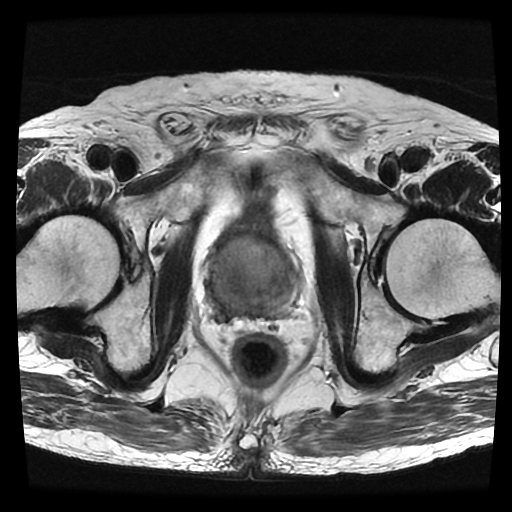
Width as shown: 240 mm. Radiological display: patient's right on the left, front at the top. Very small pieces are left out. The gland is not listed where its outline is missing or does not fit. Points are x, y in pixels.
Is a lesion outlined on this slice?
Yes, one.
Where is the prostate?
(251, 275).
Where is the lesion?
(226, 296).
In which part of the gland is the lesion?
In the right posterior gland.
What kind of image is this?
T2-weighted prostate MRI, transverse slice.
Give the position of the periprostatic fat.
(228, 207); (292, 225).
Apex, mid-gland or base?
Mid-gland.